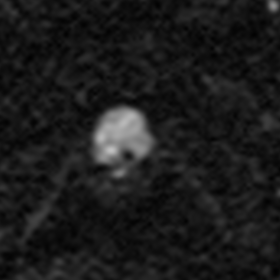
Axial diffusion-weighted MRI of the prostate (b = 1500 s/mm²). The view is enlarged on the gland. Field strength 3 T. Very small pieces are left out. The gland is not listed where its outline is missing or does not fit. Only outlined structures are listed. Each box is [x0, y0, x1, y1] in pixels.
The prostate is at box [84, 96, 156, 187]. The lesion lies in the gland on both sides of the midline: box [94, 105, 146, 167]. It occupies about 45% of the gland on this slice. Relative to the tissue around it, it is markedly hyperintense.